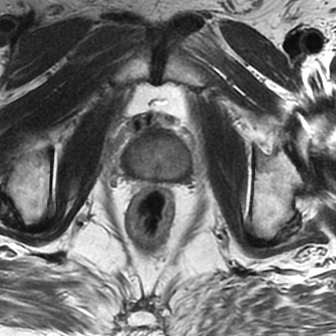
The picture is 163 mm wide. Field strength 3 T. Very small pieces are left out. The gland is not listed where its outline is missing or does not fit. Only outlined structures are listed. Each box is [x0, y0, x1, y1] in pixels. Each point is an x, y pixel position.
{"study": "Axial T2W image from a prostate MRI", "prostate gland": "box [120, 118, 194, 185]", "periprostatic adipose tissue": "(167, 99); anterior to the gland; 0.6 times the gland's area", "lesion": "none outlined", "gland size": "36 x 32 mm (transverse x anteroposterior)"}